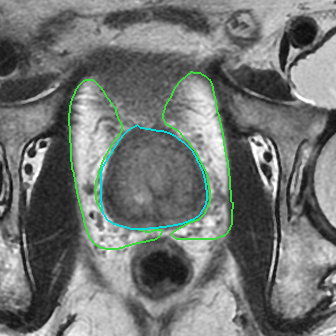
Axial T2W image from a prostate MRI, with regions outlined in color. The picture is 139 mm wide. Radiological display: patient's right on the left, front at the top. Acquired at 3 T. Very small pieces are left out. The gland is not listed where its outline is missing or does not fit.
The green line outlines the periprostatic adipose tissue. Outlined in cyan: the prostate.
The slice passes through the prostate at the mid-gland. On this slice the prostate is 43 mm wide and 42 mm front to back.